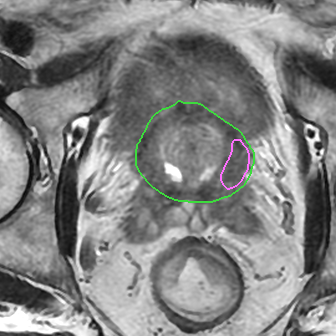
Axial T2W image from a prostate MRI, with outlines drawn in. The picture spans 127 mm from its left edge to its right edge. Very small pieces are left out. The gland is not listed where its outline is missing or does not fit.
{"green": "prostate gland", "magenta": "a lesion in the left posterior gland"}